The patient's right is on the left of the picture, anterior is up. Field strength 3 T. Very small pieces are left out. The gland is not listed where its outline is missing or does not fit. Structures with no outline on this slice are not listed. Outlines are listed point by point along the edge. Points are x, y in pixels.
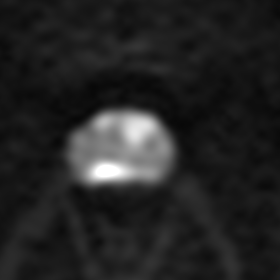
DWI of the prostate at b = 1500 s/mm², axial slice. Prostate: outline (112, 98) (156, 105) (184, 139) (184, 172) (165, 191) (91, 197) (60, 174) (64, 128). The lesion is in the gland on both sides of the midline, in 2 parts on this slice, at outline (94, 153) (127, 153) (140, 160) (145, 183) (132, 191) (89, 185) (81, 177) (81, 162); outline (116, 110) (143, 110) (152, 120) (150, 135) (142, 142) (120, 141) (107, 129). It takes up about 35% of the gland's cross-section. Relative to the tissue around it, it is markedly hyperintense.